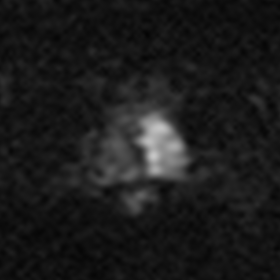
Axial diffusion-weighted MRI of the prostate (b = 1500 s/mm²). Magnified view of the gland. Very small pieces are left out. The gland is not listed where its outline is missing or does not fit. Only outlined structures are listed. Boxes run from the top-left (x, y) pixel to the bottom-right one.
The prostate is at box (79, 93) to (200, 192). The lesion (left side of the gland): box (130, 107) to (189, 181). It occupies about 35% of the gland on this slice. Relative to the tissue around it, it is markedly hyperintense.